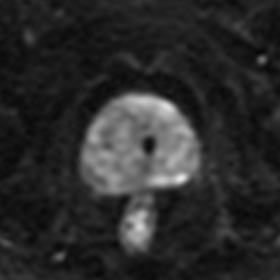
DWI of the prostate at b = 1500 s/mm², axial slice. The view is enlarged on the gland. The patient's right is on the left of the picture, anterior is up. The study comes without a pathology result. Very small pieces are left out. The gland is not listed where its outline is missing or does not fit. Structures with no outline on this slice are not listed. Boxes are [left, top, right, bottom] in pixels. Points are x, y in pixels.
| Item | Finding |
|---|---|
| Prostate | box [75, 84, 215, 196] |
| Lesion | left side of the gland, crossing the midline, in 2 parts on this slice; (150, 102); (156, 171); hyperintense to the adjacent tissue |